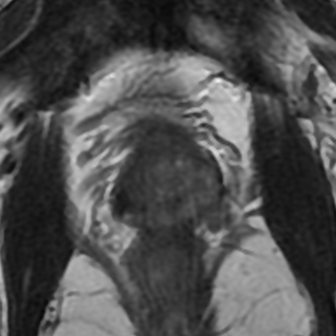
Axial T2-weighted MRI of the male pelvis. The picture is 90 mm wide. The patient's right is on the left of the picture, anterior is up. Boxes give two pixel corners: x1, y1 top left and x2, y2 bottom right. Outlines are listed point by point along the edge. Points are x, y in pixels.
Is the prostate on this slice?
Yes.
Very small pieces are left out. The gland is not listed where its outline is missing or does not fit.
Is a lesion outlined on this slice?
Yes, one.
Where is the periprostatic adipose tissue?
(191, 86).
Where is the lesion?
(204, 186).
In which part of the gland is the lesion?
In the left side of the gland.
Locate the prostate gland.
(173, 183).